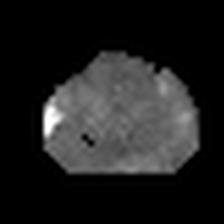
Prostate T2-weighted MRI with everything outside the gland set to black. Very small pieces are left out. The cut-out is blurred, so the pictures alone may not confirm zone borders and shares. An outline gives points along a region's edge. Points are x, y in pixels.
Picture 1. Central gland: outline 101,51 142,57 166,76 172,116 153,146 101,152 77,128 71,87.
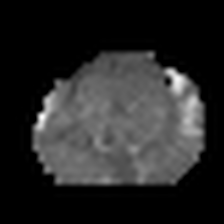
Picture 2. The central gland is at outline 101,51 152,51 166,70 172,127 142,152 102,152 71,116 71,76.
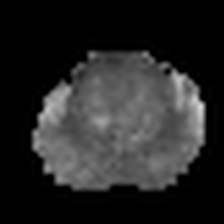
Picture 3. Position of the central gland: outline 91,52 147,52 165,65 177,89 177,125 152,157 107,163 79,151 67,134 65,88.
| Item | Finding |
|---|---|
| Central gland | about 50% of the outlined gland |